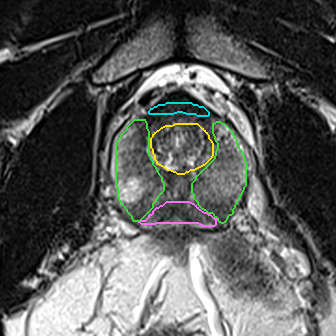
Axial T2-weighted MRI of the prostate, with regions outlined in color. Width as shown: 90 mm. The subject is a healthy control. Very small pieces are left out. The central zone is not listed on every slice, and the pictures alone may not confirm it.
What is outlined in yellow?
The transition zone.
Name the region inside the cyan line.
The anterior fibromuscular stroma.
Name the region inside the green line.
The peripheral zone.